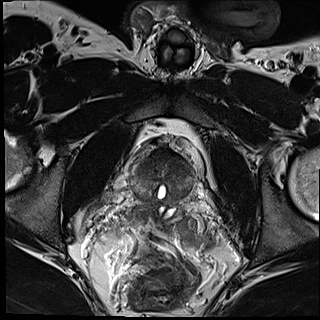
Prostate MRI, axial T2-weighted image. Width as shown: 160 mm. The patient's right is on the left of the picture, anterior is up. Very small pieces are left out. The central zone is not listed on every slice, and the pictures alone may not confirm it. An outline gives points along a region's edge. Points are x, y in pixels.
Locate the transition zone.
Outline (154, 153) (179, 156) (183, 160) (183, 170) (179, 174) (167, 174) (162, 178) (145, 177) (139, 170) (140, 165) (143, 160).
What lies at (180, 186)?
The peripheral zone (PZ).
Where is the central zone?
Outline (169, 174) (175, 174) (175, 177) (168, 183) (153, 182) (153, 178) (163, 178).